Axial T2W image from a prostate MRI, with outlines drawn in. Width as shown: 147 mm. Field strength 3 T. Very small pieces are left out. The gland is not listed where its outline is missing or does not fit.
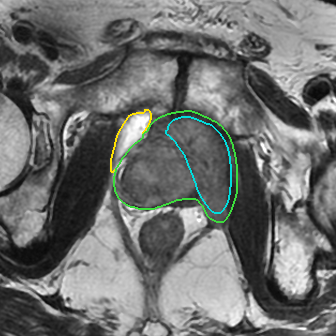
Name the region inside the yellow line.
The periprostatic fat.
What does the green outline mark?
The prostate gland.
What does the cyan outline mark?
A lesion in the left side of the gland.
This slice is at the mid-gland. Relative to the tissue around it, the lesion is mildly hypointense.